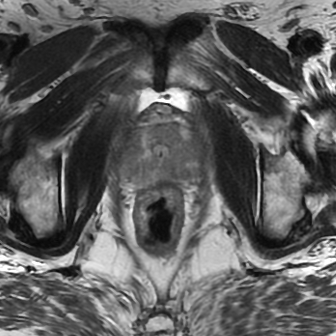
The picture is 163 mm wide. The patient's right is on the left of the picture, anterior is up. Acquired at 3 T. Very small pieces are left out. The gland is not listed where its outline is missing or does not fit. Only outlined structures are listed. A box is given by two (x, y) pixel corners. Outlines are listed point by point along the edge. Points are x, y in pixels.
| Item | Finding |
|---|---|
| Study | T2-weighted prostate MRI, transverse slice |
| Level | apex |
| Prostate gland | box (117, 106)-(207, 194) |
| Periprostatic adipose tissue | outline (144, 85) (151, 86) (159, 92) (166, 87) (179, 87) (192, 90) (192, 112) (166, 102) (160, 102) (152, 104) (135, 116) (134, 112) (137, 97); anterior to the gland; 6 mm thick in the anterior midline |
| Lesion | gland on both sides of the midline; box (123, 119)-(204, 186); 42 x 32 mm; about 65% of the gland's cross-section |